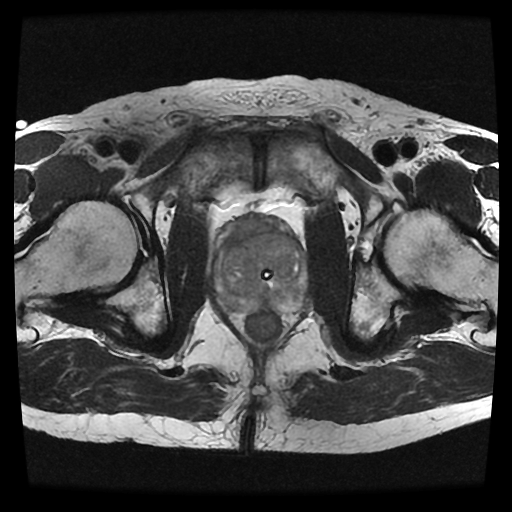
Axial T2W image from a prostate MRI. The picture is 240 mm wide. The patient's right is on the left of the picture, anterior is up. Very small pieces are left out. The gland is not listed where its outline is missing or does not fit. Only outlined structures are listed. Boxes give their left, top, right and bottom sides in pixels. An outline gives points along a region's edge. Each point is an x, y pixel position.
Findings: Level: mid-gland. Position of the prostate gland: box left=213, top=212, right=314, bottom=317. Position of the periprostatic fat: outline (234, 183) (245, 183) (256, 191) (272, 186) (285, 186) (297, 190) (306, 204) (305, 243) (295, 226) (285, 217) (263, 209) (238, 212) (227, 221) (217, 235) (209, 276) (205, 278) (208, 228) (213, 206) (220, 190). It is outlined anterior to the prostate. Anterior midline fat thickness: 9 mm. Fat-to-gland area ratio on this slice: about 0.4. The lesion lies in the right side of the gland: box left=222, top=244, right=262, bottom=300. Size on this slice: 27 x 18 mm. On this slice the prostate is 47 mm wide and 49 mm front to back.